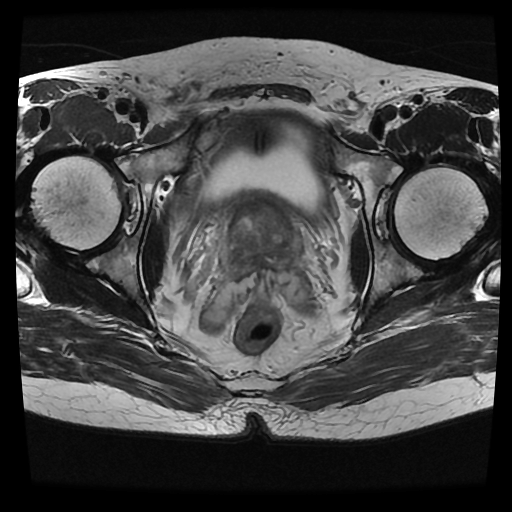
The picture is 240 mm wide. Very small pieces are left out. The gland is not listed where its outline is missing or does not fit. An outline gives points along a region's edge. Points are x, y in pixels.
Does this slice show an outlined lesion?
Yes, one.
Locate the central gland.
Outline 254,195 277,198 287,204 297,218 298,229 294,233 290,254 282,260 238,266 230,261 228,252 231,222 251,204.
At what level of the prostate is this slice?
Base.
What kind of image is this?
Axial T2W image from a prostate MRI.
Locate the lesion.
Outline 257,197 272,199 282,205 284,211 294,219 295,228 286,229 273,212 258,205.
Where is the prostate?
Outline 255,191 276,193 288,201 307,234 304,259 291,272 262,272 234,286 219,263 216,247 242,202.
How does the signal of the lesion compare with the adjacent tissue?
Mildly hypointense.